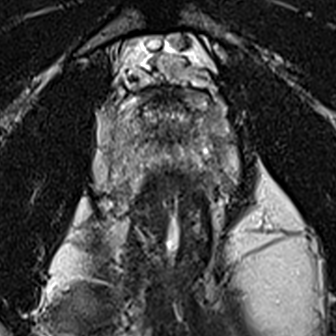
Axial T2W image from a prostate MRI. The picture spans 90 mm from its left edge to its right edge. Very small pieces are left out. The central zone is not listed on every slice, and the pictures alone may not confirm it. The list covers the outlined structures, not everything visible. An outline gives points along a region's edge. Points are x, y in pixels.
Peripheral zone (PZ): outline (128, 98) (138, 105) (138, 118) (142, 126) (153, 139) (161, 143) (181, 143) (196, 132) (196, 122) (191, 111) (191, 100) (196, 98) (209, 113) (213, 126) (213, 148) (209, 159) (195, 171) (168, 171) (131, 165) (112, 134) (112, 121) (116, 119) (118, 107). Position of the anterior fibromuscular stroma (AFMS): outline (160, 92) (180, 92) (185, 95) (185, 101) (160, 100) (153, 105) (142, 105) (150, 94).